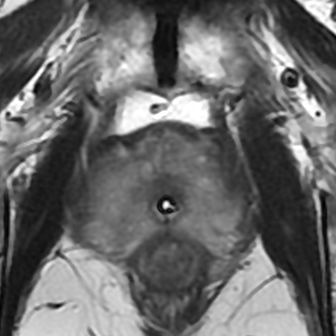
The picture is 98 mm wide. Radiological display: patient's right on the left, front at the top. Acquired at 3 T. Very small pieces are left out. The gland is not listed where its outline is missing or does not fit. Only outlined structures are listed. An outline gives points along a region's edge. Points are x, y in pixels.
{"study": "T2-weighted prostate MRI, transverse slice", "prostate gland": "outline 161,124 221,138 238,152 256,227 237,252 165,243 124,263 99,262 70,227 70,178 96,141", "periprostatic adipose tissue": "outline 132,82 157,85 173,98 193,88 213,91 218,102 218,128 196,130 181,122 157,122 133,133 121,133 116,128 114,108 119,93; anterior to the gland; 0.2 times the gland's area", "lesion": "right side of the gland; outline 117,157 148,157 158,169 150,216 130,238 84,220 88,181; 26 x 20 mm", "gland size": "55 x 40 mm (transverse x anteroposterior)"}